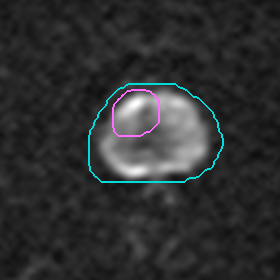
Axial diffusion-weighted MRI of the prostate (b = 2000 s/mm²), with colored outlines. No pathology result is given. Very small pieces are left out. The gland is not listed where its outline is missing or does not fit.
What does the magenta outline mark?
A lesion in the right anterior gland.
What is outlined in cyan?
The prostate gland.